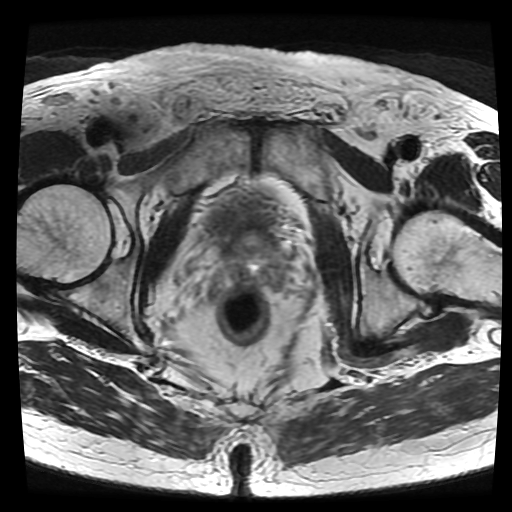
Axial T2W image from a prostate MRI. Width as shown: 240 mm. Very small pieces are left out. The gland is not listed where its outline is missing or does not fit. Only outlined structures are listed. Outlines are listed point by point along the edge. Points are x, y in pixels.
Findings: The prostate is at outline 251,226 273,228 285,242 289,277 281,291 263,285 227,286 219,278 222,243. The periprostatic fat is at outline 227,172 275,173 305,193 316,234 320,293 306,295 291,287 293,262 282,235 285,218 272,202 245,193 224,202 212,215 220,239 219,258 203,298 155,329 150,321 153,288 187,237 193,201. It lies anterior to and on both sides of the gland. Anterior midline fat thickness: 8 mm. Its area is about 2.7 times that of the gland on this slice. No lesion is outlined on this slice. The gland measures 33 mm transverse by 30 mm anteroposterior on this slice.